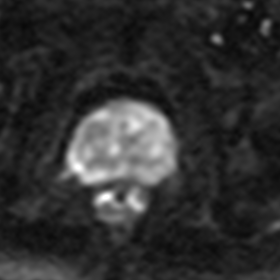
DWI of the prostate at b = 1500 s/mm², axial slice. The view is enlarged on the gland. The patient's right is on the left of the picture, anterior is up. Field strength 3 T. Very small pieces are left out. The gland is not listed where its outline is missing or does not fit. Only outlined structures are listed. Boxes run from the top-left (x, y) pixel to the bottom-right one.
{"prostate": "box (60, 90) to (184, 188)", "lesion": "none outlined"}